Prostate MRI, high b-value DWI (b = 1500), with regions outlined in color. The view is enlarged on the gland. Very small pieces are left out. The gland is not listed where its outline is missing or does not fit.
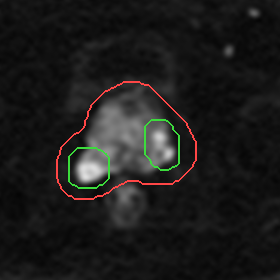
Red: the prostate gland. Green: a lesion in the right posterior gland and a lesion in the left side of the gland.